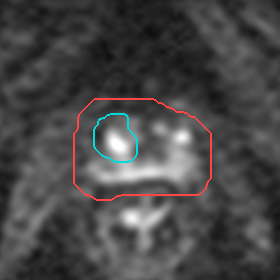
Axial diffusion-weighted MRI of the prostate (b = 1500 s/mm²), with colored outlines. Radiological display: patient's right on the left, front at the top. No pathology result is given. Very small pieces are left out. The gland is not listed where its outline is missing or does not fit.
- The red line outlines the prostate gland.
- The cyan line outlines a lesion in the right side of the gland.
Relative to the tissue around it, the lesion is hyperintense.